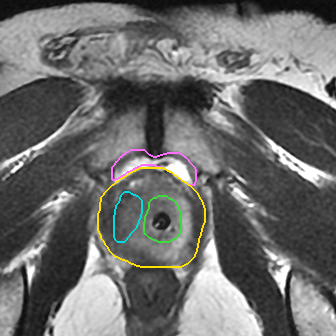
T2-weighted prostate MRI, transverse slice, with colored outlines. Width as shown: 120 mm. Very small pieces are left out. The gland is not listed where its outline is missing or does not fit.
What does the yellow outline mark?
The prostate.
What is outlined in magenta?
The periprostatic fat.
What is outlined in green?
The central gland.
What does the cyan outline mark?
A lesion in the right side of the gland.
The gland measures 37 mm transverse by 35 mm anteroposterior on this slice. The central gland makes up about 20% of the gland's cross-section.